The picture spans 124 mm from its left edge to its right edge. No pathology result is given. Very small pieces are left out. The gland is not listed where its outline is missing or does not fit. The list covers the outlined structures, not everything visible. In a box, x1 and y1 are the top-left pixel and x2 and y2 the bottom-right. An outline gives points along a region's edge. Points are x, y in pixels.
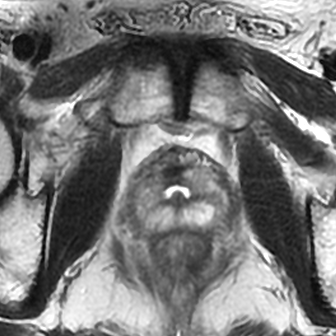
Axial T2-weighted MRI of the prostate. The prostate is at box x1=124 y1=143 x2=238 y2=246. Central gland: box x1=149 y1=153 x2=203 y2=213. The periprostatic fat is at outline 198,118 218,121 232,135 238,152 239,192 223,167 201,145 168,144 141,165 130,184 124,208 124,222 133,247 127,249 115,237 110,224 126,138 132,129 145,121 162,120 174,126 184,126. It lies anterior to and on both sides of the gland, more on the right. In the midline the fat in front of the gland is 6 mm thick. No lesion is outlined on this slice. The central gland makes up about 30% of the gland's cross-section.